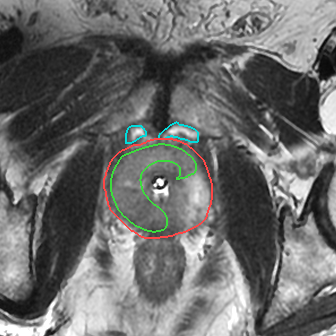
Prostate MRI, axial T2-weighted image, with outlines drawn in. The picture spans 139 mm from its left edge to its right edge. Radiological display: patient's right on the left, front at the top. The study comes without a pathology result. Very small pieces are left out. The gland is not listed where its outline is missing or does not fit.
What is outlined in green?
A lesion in the right side of the gland, crossing the midline.
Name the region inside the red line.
The prostate.
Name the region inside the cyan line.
The periprostatic adipose tissue.
On this slice the prostate is 44 mm wide and 40 mm front to back.